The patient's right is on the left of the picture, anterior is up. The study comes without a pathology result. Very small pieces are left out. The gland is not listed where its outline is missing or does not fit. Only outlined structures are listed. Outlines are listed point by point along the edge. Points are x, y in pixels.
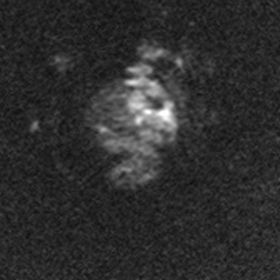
Axial diffusion-weighted MRI of the prostate (b = 1500 s/mm²). Prostate gland: outline 124,60 136,60 151,65 160,77 170,97 177,121 177,140 168,152 168,175 164,182 146,192 112,195 100,187 100,172 107,162 88,135 87,110 90,105 90,91. The lesion lies in the left anterior gland: outline 126,65 134,65 144,70 155,82 160,99 173,117 171,137 150,137 142,127 128,119 127,87 120,72. It takes up about 25% of the gland's cross-section. It is markedly hyperintense to the adjacent prostate tissue.